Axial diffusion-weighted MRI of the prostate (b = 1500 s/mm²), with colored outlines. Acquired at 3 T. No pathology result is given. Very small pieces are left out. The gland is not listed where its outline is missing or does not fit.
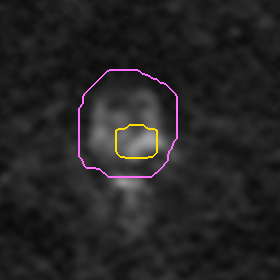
- Outlined in magenta: the prostate gland.
- Yellow: a lesion in the left posterior gland, crossing the midline.
Relative to the tissue around it, the lesion is markedly hyperintense.